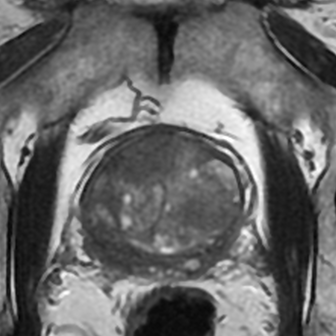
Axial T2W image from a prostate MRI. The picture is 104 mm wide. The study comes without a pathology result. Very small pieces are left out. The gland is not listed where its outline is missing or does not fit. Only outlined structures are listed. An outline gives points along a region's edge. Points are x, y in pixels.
{"level": "mid-gland", "prostate gland": "outline 166,123 215,137 239,161 249,195 243,235 232,256 199,276 111,272 87,256 78,233 79,174 117,132", "central gland": "outline 154,127 222,156 240,180 237,220 211,250 142,258 116,231 110,158", "periprostatic adipose tissue": "outline 192,76 231,89 256,121 268,168 273,249 258,259 233,261 253,215 251,185 235,148 183,122 156,122 124,130 104,142 77,181 71,202 73,221 91,270 54,262 50,253 59,161 65,135 81,107 97,89 125,77 172,83; anterior to and on both sides of the gland", "lesion 1": "right anterior central gland, crossing the midline; outline 152,135 171,141 175,168 163,184 143,189 122,178 120,156; 18 x 14 mm; mildly hypointense to the adjacent tissue", "lesion 2": "right posterior peripheral zone; outline 98,217 139,258 134,269 111,266 92,253 85,226; 20 x 10 mm; hypointense to the adjacent tissue", "gland size": "53 x 48 mm (transverse x anteroposterior)"}